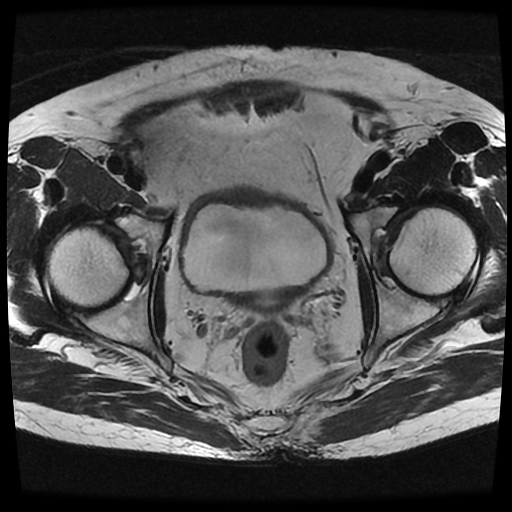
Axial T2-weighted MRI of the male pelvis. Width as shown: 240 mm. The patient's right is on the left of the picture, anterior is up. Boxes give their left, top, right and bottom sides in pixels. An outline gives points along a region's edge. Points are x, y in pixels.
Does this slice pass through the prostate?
The prostate is not on this slice. The slice is superior to the prostate base.